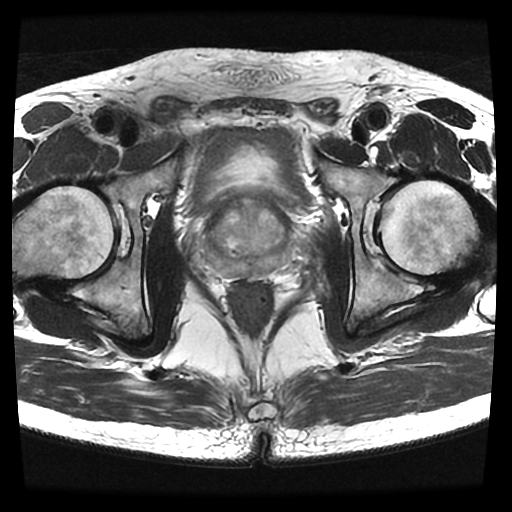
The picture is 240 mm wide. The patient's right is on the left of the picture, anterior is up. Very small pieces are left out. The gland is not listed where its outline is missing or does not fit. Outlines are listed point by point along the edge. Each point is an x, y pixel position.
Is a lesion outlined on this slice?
No.
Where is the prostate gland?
Outline 236,191 269,193 292,211 296,241 280,270 254,278 227,278 201,259 201,220 218,199.
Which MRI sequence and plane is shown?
T2-weighted prostate MRI, transverse slice.
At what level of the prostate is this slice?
Base.
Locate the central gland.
Outline 242,193 268,197 287,214 288,243 269,260 228,260 205,236 204,221 214,206.